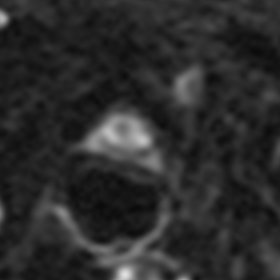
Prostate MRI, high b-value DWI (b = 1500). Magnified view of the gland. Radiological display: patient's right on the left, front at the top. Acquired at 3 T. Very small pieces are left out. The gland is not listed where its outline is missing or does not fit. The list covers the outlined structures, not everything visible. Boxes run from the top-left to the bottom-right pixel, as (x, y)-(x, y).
- The prostate gland is at box (80, 96)-(184, 196).
- The lesion lies in the left side of the gland: box (124, 124)-(168, 180). It is markedly hyperintense to the adjacent prostate tissue.